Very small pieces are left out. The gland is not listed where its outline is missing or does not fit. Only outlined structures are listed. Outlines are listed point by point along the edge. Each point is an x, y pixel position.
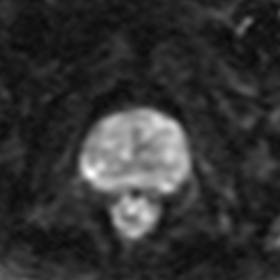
Findings: Axial diffusion-weighted MRI of the prostate (b = 1500 s/mm²). Position of the prostate gland: outline 127,95 175,105 192,128 196,139 193,174 175,196 100,193 76,173 82,129 90,118. This slice has no outlined lesion.